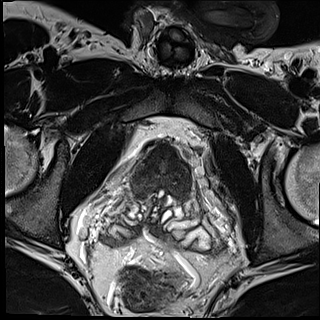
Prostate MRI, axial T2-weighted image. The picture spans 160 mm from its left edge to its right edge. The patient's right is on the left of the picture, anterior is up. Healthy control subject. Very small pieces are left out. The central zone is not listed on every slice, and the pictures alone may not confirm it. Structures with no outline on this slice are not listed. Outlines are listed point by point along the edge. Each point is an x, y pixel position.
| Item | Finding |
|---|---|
| Peripheral zone (PZ) | right outline 136,167 142,167 145,181 150,185 155,186 155,192 150,198 136,198 130,188 130,176; left outline 187,167 191,170 191,192 188,196 174,196 168,186 176,185 183,177 |
| Transition zone (TZ) | outline 152,157 172,157 181,164 181,168 176,170 150,170 145,167 145,163 |
| Central zone (CZ) | outline 146,170 183,170 183,175 177,183 155,184 143,178 142,172 |
| Gland size | 31 x 21 mm (transverse x anteroposterior) |
| Peripheral zone signal | hyperintense to the transition zone |